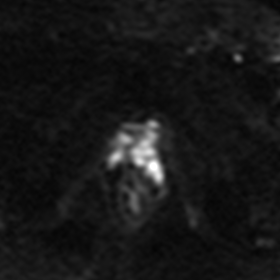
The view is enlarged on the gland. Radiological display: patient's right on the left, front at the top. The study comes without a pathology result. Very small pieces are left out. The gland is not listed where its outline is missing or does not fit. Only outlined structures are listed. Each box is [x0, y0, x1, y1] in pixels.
DWI of the prostate at b = 1500 s/mm², axial slice. The prostate is at box [95, 112, 181, 200]. The lesion is in the left side of the gland, at box [131, 135, 170, 190]. It takes up about 30% of the gland's cross-section. It is markedly hyperintense to the adjacent prostate tissue.